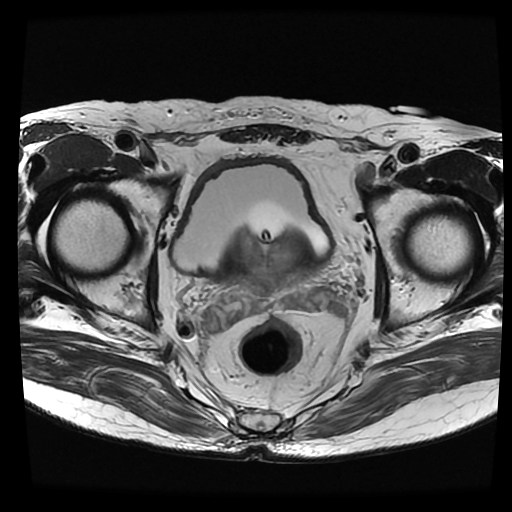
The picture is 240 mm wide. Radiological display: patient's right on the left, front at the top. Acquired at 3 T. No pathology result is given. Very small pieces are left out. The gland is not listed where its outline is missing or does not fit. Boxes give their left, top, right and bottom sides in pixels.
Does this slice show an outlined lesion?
No.
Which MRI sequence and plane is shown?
Axial T2-weighted MRI of the prostate.
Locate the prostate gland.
Box left=238, top=229, right=308, bottom=281.
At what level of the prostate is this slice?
Base.
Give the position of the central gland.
Box left=238, top=229, right=308, bottom=281.